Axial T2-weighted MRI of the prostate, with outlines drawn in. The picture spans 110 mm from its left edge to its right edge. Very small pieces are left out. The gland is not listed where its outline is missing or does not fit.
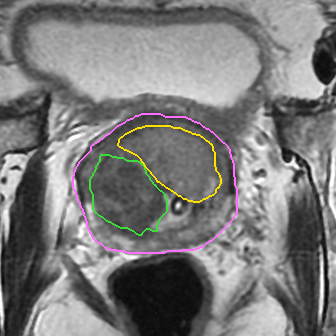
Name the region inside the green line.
The central gland.
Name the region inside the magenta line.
The prostate.
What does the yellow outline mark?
A lesion in the left anterior gland, crossing the midline.
Level: mid-gland. The central gland makes up about 25% of the gland's cross-section.